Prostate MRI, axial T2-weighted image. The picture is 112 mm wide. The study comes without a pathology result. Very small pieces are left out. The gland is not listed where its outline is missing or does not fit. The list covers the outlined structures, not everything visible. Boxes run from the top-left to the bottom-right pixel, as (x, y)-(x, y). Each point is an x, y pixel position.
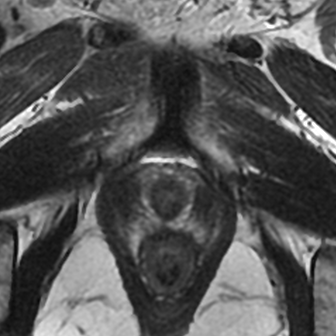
Findings: This slice is at the apex. The prostate is at box (118, 160)-(216, 240). Position of the central gland: (166, 198). This slice has no outlined lesion. About 25% of the gland's area here is central gland.